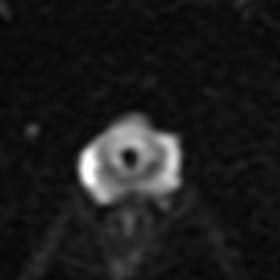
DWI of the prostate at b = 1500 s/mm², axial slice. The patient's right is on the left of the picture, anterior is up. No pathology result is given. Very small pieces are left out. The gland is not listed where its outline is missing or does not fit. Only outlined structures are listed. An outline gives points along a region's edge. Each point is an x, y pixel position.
The prostate is at outline (118, 107) (146, 107) (165, 125) (192, 130) (193, 176) (173, 197) (132, 201) (112, 213) (88, 212) (72, 200) (65, 185) (64, 148) (99, 115). The lesion lies in the right side of the gland: outline (84, 144) (101, 145) (109, 157) (117, 200) (108, 205) (85, 201) (72, 177) (72, 157). It is hyperintense to the adjacent prostate tissue.